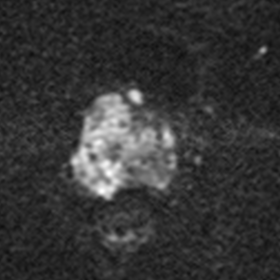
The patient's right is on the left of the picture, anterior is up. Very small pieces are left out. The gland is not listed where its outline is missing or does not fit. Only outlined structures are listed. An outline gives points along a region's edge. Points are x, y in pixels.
Prostate MRI, high b-value DWI (b = 1500). Prostate: outline (124, 83) (137, 83) (145, 89) (145, 106) (151, 114) (169, 114) (176, 120) (183, 139) (183, 177) (169, 197) (152, 192) (125, 192) (116, 203) (92, 205) (79, 199) (67, 187) (60, 170) (60, 152) (90, 94) (97, 90) (112, 90). The lesion is in the right side of the gland, at outline (106, 92) (129, 99) (131, 134) (128, 139) (117, 137) (110, 153) (115, 157) (123, 154) (133, 159) (134, 173) (112, 199) (99, 199) (76, 182) (69, 164) (92, 101). It takes up about 40% of the gland's cross-section. It is hyperintense to the adjacent prostate tissue.